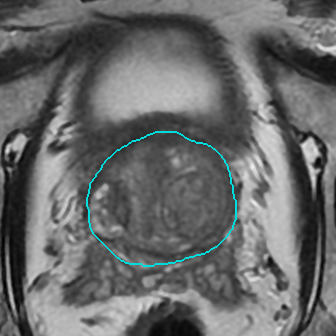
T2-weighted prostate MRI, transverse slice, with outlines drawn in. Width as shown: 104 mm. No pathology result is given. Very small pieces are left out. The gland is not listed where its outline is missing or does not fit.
- Outlined in cyan: the prostate.
The slice passes through the prostate at the base. On this slice the prostate is 45 mm wide and 41 mm front to back.